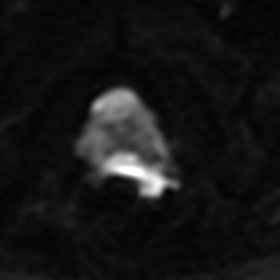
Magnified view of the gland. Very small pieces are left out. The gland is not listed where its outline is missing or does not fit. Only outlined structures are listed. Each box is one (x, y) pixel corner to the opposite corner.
DWI of the prostate at b = 2000 s/mm², axial slice. The prostate is at box (67, 78) to (200, 207). The lesion lies in the posterior gland on both sides of the midline: box (94, 142) to (192, 200). It occupies about 30% of the gland on this slice. Relative to the tissue around it, it is markedly hyperintense.